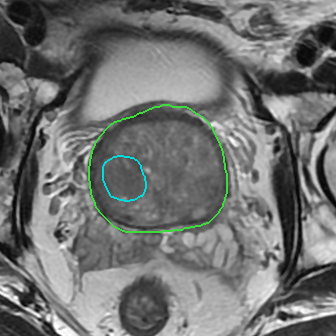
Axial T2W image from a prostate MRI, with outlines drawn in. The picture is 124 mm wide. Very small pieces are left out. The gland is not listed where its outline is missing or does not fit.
- Outlined in green: the prostate gland.
- The cyan line outlines a lesion in the right side of the gland.
This slice is at the base. The gland measures 50 mm transverse by 46 mm anteroposterior on this slice.